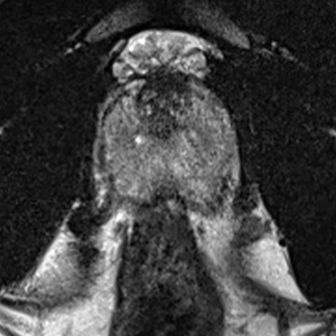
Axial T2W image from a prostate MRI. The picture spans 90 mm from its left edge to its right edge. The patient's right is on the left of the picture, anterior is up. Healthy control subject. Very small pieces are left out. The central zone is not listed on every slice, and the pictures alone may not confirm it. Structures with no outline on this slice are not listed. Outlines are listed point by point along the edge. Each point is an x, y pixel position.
Position of the peripheral zone (PZ): outline 197,83 219,98 234,122 229,177 212,200 193,198 177,180 161,180 146,202 128,202 117,193 107,161 107,117 117,98 139,96 137,131 144,139 170,141 197,115. Position of the transition zone (TZ): outline 156,88 188,88 196,98 193,122 166,142 140,133 143,93. Position of the anterior fibromuscular stroma: outline 160,77 183,77 191,88 145,88. On this slice the prostate is 34 mm wide and 33 mm front to back. The peripheral zone has higher T2 signal than the transition zone.